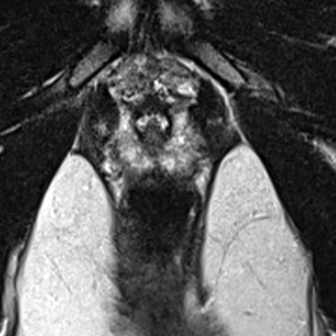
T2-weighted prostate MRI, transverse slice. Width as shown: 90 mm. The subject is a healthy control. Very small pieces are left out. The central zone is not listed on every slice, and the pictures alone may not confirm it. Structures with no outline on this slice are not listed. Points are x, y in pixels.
The anterior fibromuscular stroma (AFMS) is at (156, 99).